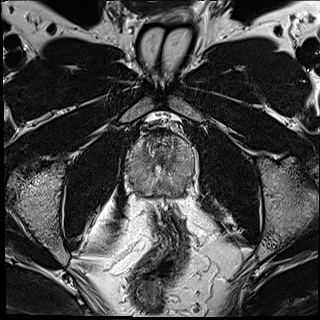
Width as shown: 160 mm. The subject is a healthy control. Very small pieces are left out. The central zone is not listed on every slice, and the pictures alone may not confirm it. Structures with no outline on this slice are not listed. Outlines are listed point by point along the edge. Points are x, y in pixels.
- Prostate MRI, axial T2-weighted image.
- The peripheral zone (PZ) lies on both sides: on the right at outline 140,143 143,165 156,179 156,187 149,190 145,193 147,195 137,194 129,181 129,165 133,152; on the left at outline 176,136 193,149 193,161 196,167 194,179 183,194 177,193 177,189 167,179 178,163.
- Position of the transition zone (TZ): outline 159,136 169,137 176,144 177,160 175,166 170,171 157,166 154,168 154,172 145,166 141,145 145,141.
- Position of the anterior fibromuscular stroma (AFMS): outline 157,129 169,130 171,135 160,135 155,137 146,137 146,134 148,134 153,130 156,130.
- On this slice the prostate is 34 mm wide and 34 mm front to back.
- The peripheral zone is hyperintense to the transition zone.